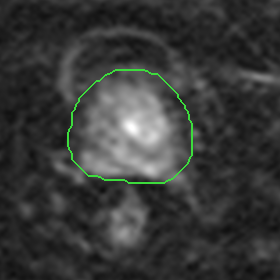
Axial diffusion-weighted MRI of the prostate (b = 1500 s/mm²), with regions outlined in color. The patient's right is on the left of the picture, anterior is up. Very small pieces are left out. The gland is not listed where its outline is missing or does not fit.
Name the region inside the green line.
The prostate gland.